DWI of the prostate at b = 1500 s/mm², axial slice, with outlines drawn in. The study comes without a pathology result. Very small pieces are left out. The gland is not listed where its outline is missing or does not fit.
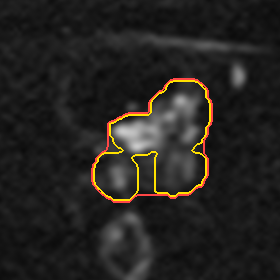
Outlines: The red line outlines the prostate. The yellow line outlines a lesion in the left side of the gland, crossing the midline.